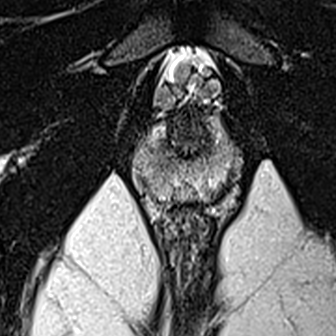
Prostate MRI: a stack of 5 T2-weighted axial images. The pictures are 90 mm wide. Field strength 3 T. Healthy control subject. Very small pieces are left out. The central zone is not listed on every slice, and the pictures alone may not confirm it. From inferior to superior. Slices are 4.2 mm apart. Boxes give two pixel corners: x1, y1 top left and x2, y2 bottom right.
Picture 1. Position of the anterior fibromuscular stroma: box x1=172 y1=113 x2=203 y2=122.
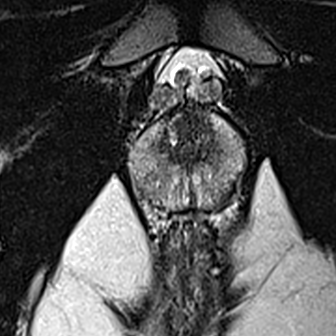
Picture 2. The anterior fibromuscular stroma is at box x1=168 y1=108 x2=210 y2=115.
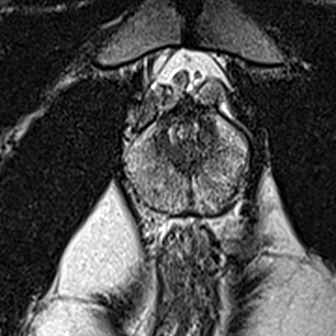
Picture 3. Anterior fibromuscular stroma: box x1=168 y1=106 x2=206 y2=115.
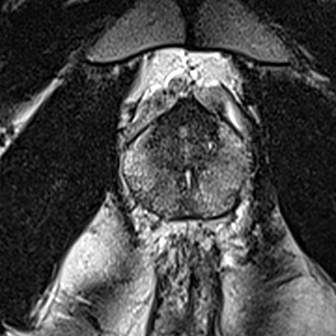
Picture 4. Anterior fibromuscular stroma: box x1=163 y1=109 x2=214 y2=122.
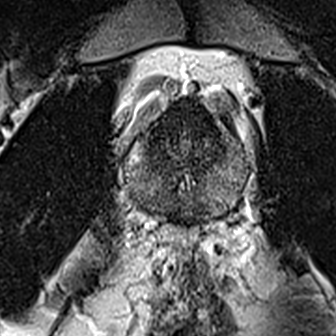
Picture 5. Anterior fibromuscular stroma: box x1=163 y1=108 x2=207 y2=124.
Largest cross-section: about 32 x 29 mm (transverse x anteroposterior). About 25% of the outlined gland is transition zone. About 65% of the outlined gland is peripheral zone.